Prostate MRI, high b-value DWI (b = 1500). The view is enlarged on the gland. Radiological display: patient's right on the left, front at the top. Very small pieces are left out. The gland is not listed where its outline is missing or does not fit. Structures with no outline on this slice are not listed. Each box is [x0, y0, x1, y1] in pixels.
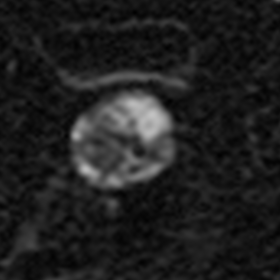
Findings: Prostate gland: box [61, 73, 191, 193]. The lesion (gland on both sides of the midline, in 2 parts on this slice): box [74, 154, 123, 180]; box [107, 86, 178, 151]. It occupies about 35% of the gland on this slice. Relative to the tissue around it, it is markedly hyperintense.